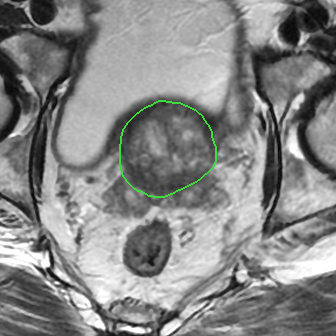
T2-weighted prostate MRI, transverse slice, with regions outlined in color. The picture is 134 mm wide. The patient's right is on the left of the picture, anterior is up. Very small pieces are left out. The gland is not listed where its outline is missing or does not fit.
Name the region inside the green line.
The prostate gland.
This slice is at the base.